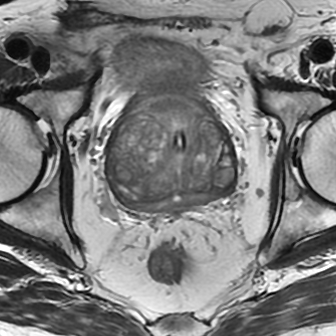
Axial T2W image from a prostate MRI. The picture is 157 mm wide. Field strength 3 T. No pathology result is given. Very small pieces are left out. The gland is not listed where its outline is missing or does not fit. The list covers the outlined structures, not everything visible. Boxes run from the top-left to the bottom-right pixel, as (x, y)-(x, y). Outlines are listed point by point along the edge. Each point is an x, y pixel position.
{"prostate gland": "box (101, 90)-(243, 218)", "central gland": "box (109, 100)-(236, 202)", "periprostatic fat": "outline (100, 80) (117, 82) (129, 90) (104, 134) (97, 173) (109, 205) (132, 221) (121, 231) (103, 261) (93, 266) (73, 227) (72, 191) (74, 157) (85, 134); outline (231, 73) (245, 74) (252, 81) (273, 139) (268, 224) (255, 244) (246, 242) (239, 214) (249, 181) (245, 154) (231, 123) (210, 96) (211, 87); on both sides of the gland", "lesion": "none outlined", "gland size": "66 x 60 mm (transverse x anteroposterior)", "central gland share": "about 70% of the gland's area"}